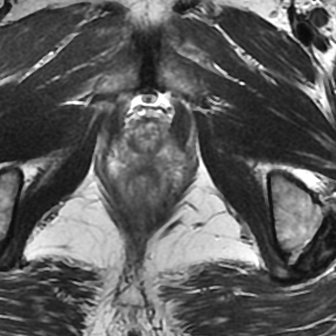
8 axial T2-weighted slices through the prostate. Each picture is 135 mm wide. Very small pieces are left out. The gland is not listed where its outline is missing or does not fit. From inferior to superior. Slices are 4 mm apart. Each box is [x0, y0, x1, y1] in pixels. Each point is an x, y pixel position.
Picture 1, apex. Prostate gland: box [128, 118, 167, 153].
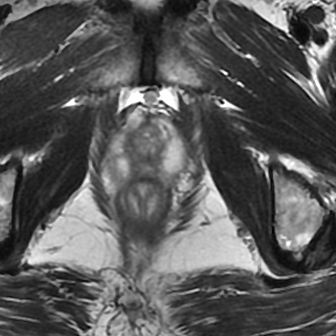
Picture 2, apex. Position of the central gland: (149, 141). Lesion 1 is in the right peripheral zone, at (132, 159).
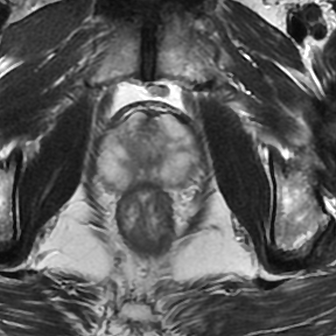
Picture 3, mid-gland. Central gland: (146, 146). Lesion 1 (right central gland, crossing the midline): (142, 155).
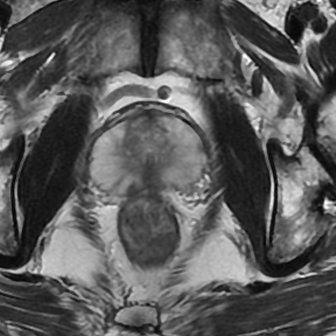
Picture 4, mid-gland. The central gland is at (149, 149).
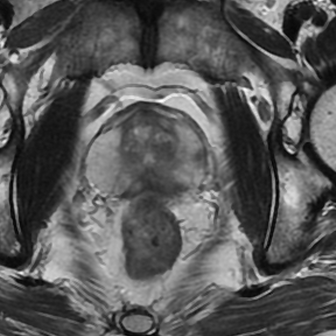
Picture 5, mid-gland. Central gland: (149, 148). Lesion 2 (left peripheral zone): (198, 156).
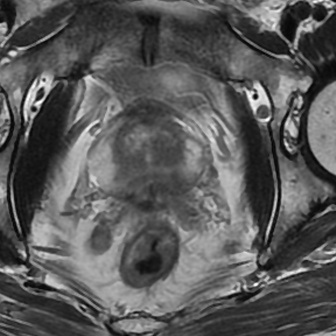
Picture 6, mid-gland. The central gland is at (152, 137). Lesion 3 is in the left anterior central gland, at (172, 127).
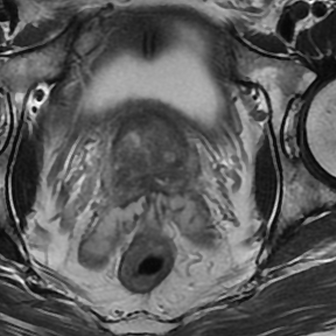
Picture 7, base. Position of the central gland: (154, 150). Lesion 3 lies in the left anterior central gland: (183, 139).
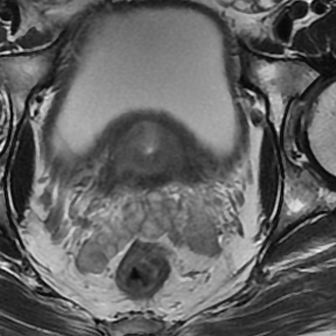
Picture 8, base. The central gland is at (148, 148).
Prostate: 50 mm transverse, 42 mm anteroposterior, 32 mm craniocaudal; outlined volume about 35 mL. Lesion 1 is in the right central gland and peripheral zone, crossing the midline, apex to mid-gland, on pictures 2 to 3, largest on picture 3 (21 x 15 mm), about 1.2 mL; hypointense to the adjacent tissue on picture 3. Lesion 2 is in the left peripheral zone, mid-gland, on picture 5 (10 x 6 mm), about 0.2 mL; mildly hypointense to the adjacent tissue. Lesion 3 is in the left anterior central gland, mid-gland to base, on pictures 6 to 7, largest on picture 7 (23 x 7 mm), about 0.6 mL; mildly hypointense to the adjacent tissue on picture 7. The outlined periprostatic fat has a volume of about 23 mL, 0.7 times that of the gland.